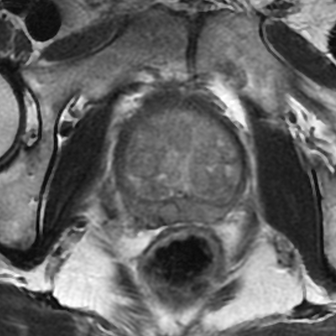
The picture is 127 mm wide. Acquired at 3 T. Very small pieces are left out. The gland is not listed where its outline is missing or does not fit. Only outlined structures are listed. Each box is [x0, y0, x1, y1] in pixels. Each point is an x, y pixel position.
Prostate MRI, axial T2-weighted image. Prostate: box [107, 91, 247, 231]. Position of the central gland: (175, 152). Periprostatic fat: (254, 169). It lies anterior to and on both sides of the gland. Fat-to-gland area ratio on this slice: about 0.1. The lesion is in the right posterior peripheral zone, at (156, 212). Size on this slice: 27 x 11 mm. The gland measures 53 mm transverse by 53 mm anteroposterior on this slice.